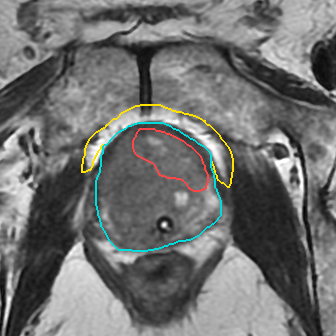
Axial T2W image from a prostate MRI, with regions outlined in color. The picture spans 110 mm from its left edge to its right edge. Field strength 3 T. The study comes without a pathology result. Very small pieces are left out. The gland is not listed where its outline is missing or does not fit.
Outlined in yellow: the periprostatic fat. Cyan: the prostate gland. Outlined in red: a lesion in the left anterior gland, crossing the midline.